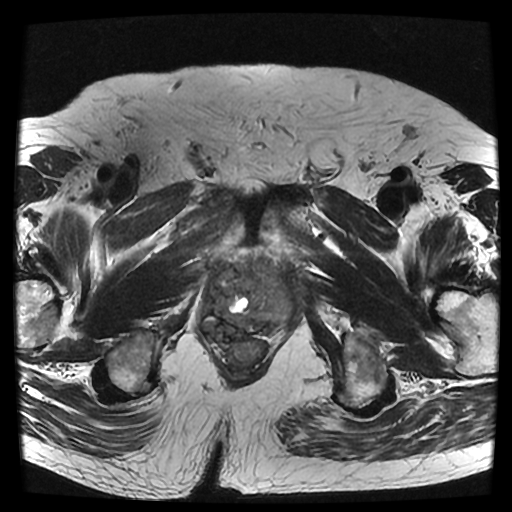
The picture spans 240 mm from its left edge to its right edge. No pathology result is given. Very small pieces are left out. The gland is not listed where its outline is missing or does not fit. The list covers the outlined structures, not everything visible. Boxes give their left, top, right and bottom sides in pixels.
{"study": "T2-weighted prostate MRI, transverse slice", "prostate gland": "box left=201, top=261, right=294, bottom=341", "lesion": "right side of the gland; box left=203, top=266, right=246, bottom=339; 35 x 20 mm; about 35% of the gland's cross-section"}